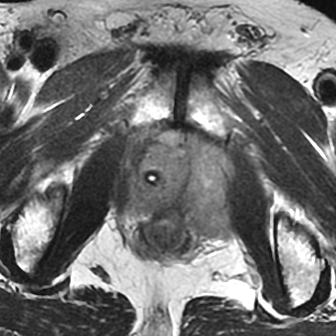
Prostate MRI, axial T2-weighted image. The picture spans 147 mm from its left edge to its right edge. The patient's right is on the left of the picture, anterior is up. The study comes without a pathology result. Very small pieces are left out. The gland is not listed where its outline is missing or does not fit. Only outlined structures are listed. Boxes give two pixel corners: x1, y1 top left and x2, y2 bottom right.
- Position of the prostate: box x1=113 y1=128 x2=241 y2=245.
- The lesion is in the left side of the gland, at box x1=167 y1=134 x2=236 y2=241. Size on this slice: 50 x 30 mm. It occupies about 45% of the gland on this slice.
- On this slice the prostate is 56 mm wide and 51 mm front to back.